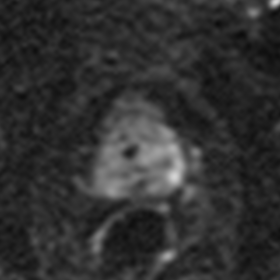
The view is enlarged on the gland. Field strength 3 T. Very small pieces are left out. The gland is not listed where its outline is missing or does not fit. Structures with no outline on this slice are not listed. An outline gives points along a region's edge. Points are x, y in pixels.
DWI of the prostate at b = 1500 s/mm², axial slice. Prostate gland: outline (119, 85) (147, 85) (191, 142) (195, 190) (187, 200) (134, 211) (102, 211) (84, 201) (83, 163) (93, 142) (100, 98). No lesion is outlined on this slice.